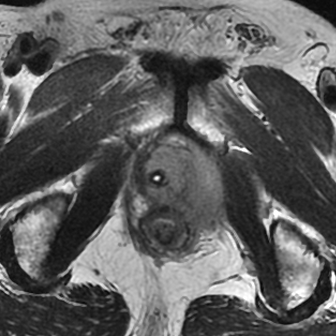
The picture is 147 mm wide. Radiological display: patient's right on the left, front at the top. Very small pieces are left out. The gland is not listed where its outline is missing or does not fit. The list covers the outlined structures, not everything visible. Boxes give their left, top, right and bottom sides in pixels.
T2-weighted prostate MRI, transverse slice. The slice passes through the prostate at the apex. Position of the prostate: box left=132, top=129, right=229, bottom=238. The lesion (left side of the gland): box left=176, top=142, right=223, bottom=232. It measures 40 x 21 mm. It occupies about 35% of the gland on this slice.